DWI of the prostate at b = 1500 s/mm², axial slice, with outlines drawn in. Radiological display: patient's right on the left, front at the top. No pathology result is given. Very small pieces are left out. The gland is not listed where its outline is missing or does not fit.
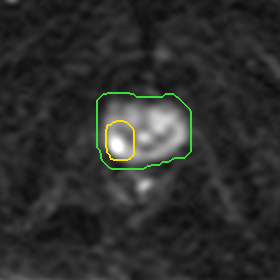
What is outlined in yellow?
A lesion in the right side of the gland.
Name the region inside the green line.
The prostate gland.
The lesion is hyperintense to the adjacent prostate tissue.